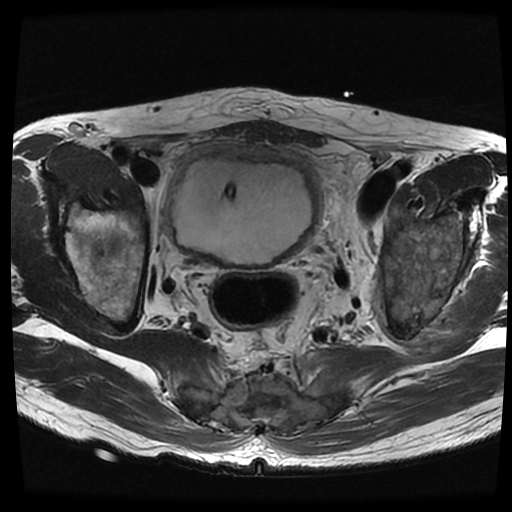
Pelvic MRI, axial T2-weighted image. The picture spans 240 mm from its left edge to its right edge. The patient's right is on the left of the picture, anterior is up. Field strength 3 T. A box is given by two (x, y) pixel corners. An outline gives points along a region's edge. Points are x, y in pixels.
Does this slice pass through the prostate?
No. The slice lies above the base of the gland.